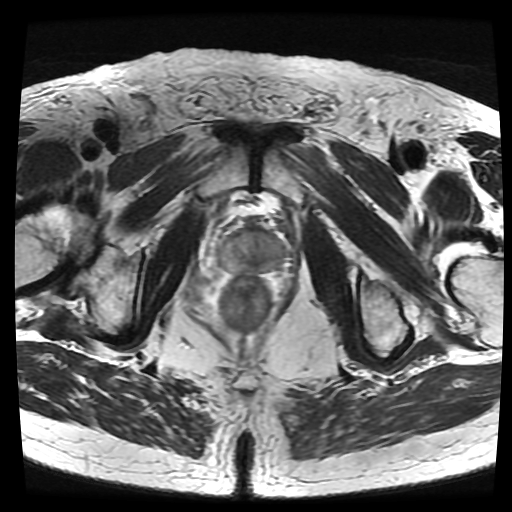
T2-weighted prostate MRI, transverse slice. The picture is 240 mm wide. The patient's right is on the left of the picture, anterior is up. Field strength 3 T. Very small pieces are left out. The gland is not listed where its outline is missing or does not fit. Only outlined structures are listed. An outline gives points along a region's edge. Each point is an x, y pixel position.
- The prostate is at outline 246,224 269,228 287,242 289,265 283,272 234,278 216,268 216,244.
- Periprostatic fat: outline 265,187 273,188 281,195 283,199 281,214 237,220 222,227 214,226 216,221 223,218 221,206 226,202 230,191 251,189 255,192. It lies anterior to the gland. Fat-to-gland area ratio on this slice: about 0.6.
- The lesion (left side of the gland): outline 274,240 285,247 285,255 279,262 268,262 263,259 266,244. Size on this slice: 12 x 10 mm.
- On this slice the prostate is 34 mm wide and 24 mm front to back.